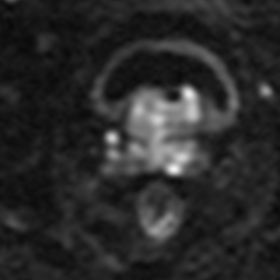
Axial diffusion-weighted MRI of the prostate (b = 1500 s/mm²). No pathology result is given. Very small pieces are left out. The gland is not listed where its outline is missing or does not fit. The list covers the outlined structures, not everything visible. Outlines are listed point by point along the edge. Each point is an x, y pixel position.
Findings: Prostate: outline (176, 77) (205, 84) (210, 94) (206, 156) (199, 170) (185, 182) (96, 178) (91, 144) (99, 126) (125, 126) (142, 136) (171, 134) (168, 88). The lesion (gland on both sides of the midline, in 2 parts on this slice): outline (99, 126) (125, 126) (142, 136) (199, 132) (206, 137) (206, 156) (185, 182) (96, 178) (91, 144); outline (176, 76) (207, 84) (210, 126) (185, 131) (171, 122) (167, 88). It takes up about 95% of the gland's cross-section.